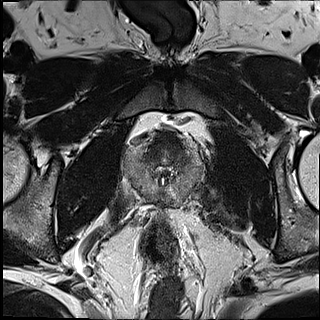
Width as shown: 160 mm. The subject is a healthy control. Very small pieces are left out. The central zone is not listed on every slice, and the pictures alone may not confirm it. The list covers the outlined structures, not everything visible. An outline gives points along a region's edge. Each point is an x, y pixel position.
- Prostate MRI, axial T2-weighted image.
- The peripheral zone lies on both sides: on the right at outline (147, 140) (151, 140) (151, 145) (144, 155) (144, 160) (159, 190) (156, 194) (142, 195) (125, 173) (125, 155) (133, 145); on the left at outline (183, 139) (187, 139) (198, 150) (202, 174) (189, 202) (180, 205) (179, 201) (169, 194) (169, 188) (173, 184) (174, 174) (187, 158) (182, 147).
- Position of the transition zone: outline (156, 141) (179, 143) (187, 154) (182, 165) (177, 169) (152, 168) (146, 161) (146, 152).
- Position of the anterior fibromuscular stroma (AFMS): outline (158, 133) (168, 133) (179, 138) (180, 143) (153, 141) (153, 137).
- On this slice the prostate is 39 mm wide and 37 mm front to back.
- The peripheral zone is hyperintense to the transition zone.